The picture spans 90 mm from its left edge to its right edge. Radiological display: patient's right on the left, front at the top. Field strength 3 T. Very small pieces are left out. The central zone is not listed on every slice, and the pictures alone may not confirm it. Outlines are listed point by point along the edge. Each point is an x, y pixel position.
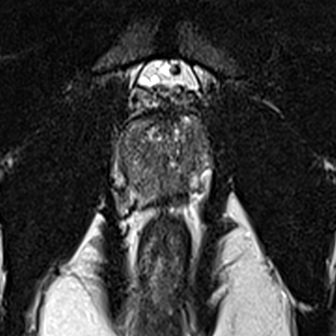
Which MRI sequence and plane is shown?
Axial T2W image from a prostate MRI.
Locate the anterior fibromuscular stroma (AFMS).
Outline 152,112 177,112 182,116 182,121 159,122 157,120 151,120 146,115.
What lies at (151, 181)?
The peripheral zone.
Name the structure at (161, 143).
The transition zone.